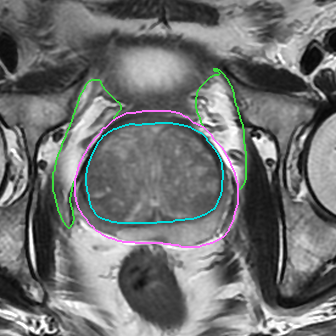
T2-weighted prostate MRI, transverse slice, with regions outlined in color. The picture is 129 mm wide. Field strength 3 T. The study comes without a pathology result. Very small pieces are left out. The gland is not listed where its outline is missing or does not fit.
- Outlined in cyan: the central gland.
- The green line outlines the periprostatic adipose tissue.
- Magenta: the prostate gland.
Level: mid-gland. The gland measures 62 mm transverse by 52 mm anteroposterior on this slice. About 70% of the gland's area here is central gland.